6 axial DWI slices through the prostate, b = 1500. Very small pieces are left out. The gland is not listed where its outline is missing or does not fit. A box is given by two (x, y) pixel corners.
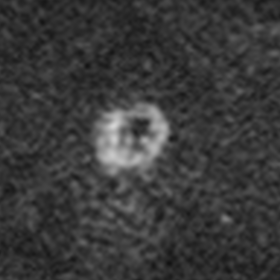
Picture 1. Prostate gland: box (88, 104)-(172, 186).
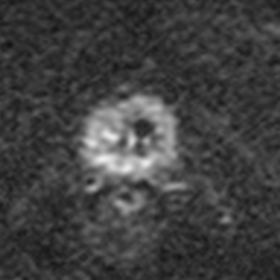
Picture 2. Position of the prostate gland: box (76, 90)-(172, 189).
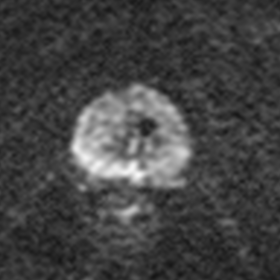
Picture 3. Prostate gland: box (64, 87)-(201, 195). The lesion (left posterior gland): box (131, 145)-(190, 189).
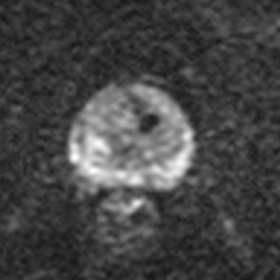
Picture 4. Position of the prostate gland: box (67, 81)-(201, 198). The lesion (left posterior gland): box (134, 151)-(193, 186).
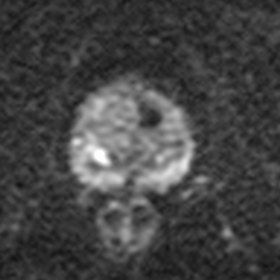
Picture 5. The prostate gland is at box (61, 75)-(196, 203). The lesion lies in the left posterior gland: box (129, 157)-(184, 192).
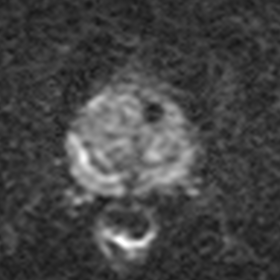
Picture 6. The prostate gland is at box (67, 84)-(201, 198).
{"gland": "largest cross-section on picture 5", "lesion": "left posterior gland; pictures 3 to 5, largest on picture 3"}